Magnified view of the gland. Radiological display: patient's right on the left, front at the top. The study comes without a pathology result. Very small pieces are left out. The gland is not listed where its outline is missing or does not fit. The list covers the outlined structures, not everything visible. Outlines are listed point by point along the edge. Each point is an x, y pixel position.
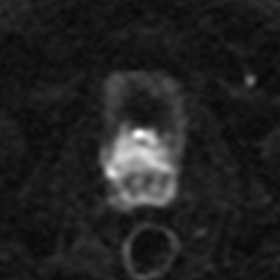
- DWI of the prostate at b = 1500 s/mm², axial slice.
- Position of the prostate gland: outline 118,118 160,118 169,127 189,169 188,189 178,211 118,217 105,207 89,153 104,128.
- The lesion is in the gland on both sides of the midline, at outline 121,126 153,126 174,147 179,175 134,175 109,184 100,170 100,153 110,134. It occupies about 45% of the gland on this slice. Relative to the tissue around it, it is markedly hyperintense.